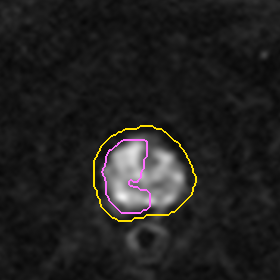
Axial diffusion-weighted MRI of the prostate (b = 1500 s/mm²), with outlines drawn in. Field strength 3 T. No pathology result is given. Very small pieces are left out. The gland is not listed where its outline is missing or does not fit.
- Outlined in yellow: the prostate.
- Outlined in magenta: a lesion in the right side of the gland.
Relative to the tissue around it, the lesion is hyperintense.